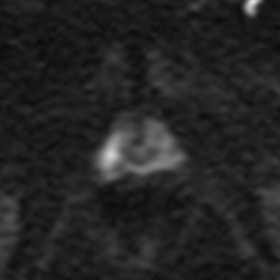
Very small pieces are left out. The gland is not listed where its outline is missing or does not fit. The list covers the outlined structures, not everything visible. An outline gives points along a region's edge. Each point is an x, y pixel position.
- Axial diffusion-weighted MRI of the prostate (b = 1500 s/mm²).
- Prostate gland: outline 129,104 165,113 189,136 189,171 146,193 98,192 85,178 85,153 105,125.
- The lesion is in the right side of the gland, at outline 120,126 131,129 131,145 119,169 103,181 94,171 94,151. Relative to the tissue around it, it is hyperintense.